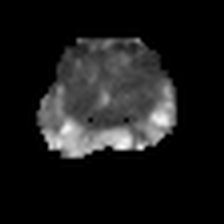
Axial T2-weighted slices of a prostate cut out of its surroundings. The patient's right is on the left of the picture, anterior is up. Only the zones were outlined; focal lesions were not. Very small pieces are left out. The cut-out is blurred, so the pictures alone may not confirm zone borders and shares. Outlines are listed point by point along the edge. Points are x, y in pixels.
Picture 1. Position of the peripheral zone: outline 162,71 168,71 177,90 177,122 172,133 155,146 143,150 106,147 83,158 62,158 58,151 49,149 36,117 41,99 55,83 65,108 79,118 126,122 138,118 156,100.
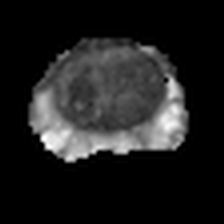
Picture 2. Peripheral zone, in 2 parts: outline 148,46 168,55 176,67 177,80 185,90 189,130 181,145 175,150 134,150 127,154 102,150 75,162 66,162 46,150 29,125 28,108 33,87 44,76 49,64 56,62 53,84 67,118 99,130 122,130 150,118 168,84 156,56 145,52; outline 58,55 64,56 63,62 57,62.
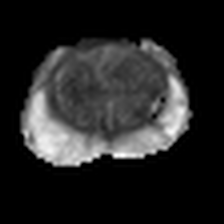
Picture 3. The peripheral zone is at outline 144,38 164,47 176,59 177,68 188,87 192,117 185,133 167,150 143,158 114,158 106,154 79,166 54,166 38,158 25,145 20,116 32,84 33,71 45,55 59,46 67,47 48,81 49,104 57,116 83,130 122,134 154,118 165,97 164,72 160,64 145,52 141,45.
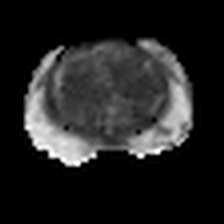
Picture 4. Peripheral zone: outline 140,38 154,38 168,47 192,83 193,126 185,141 142,158 123,150 102,150 79,166 66,166 38,150 25,129 24,100 33,71 57,47 63,48 57,56 56,69 49,73 48,103 53,116 67,130 118,138 138,134 156,121 168,104 169,83 160,64 137,45.
About 55% of the outlined gland is central gland. The peripheral zone accounts for about 45% of the outlined gland volume.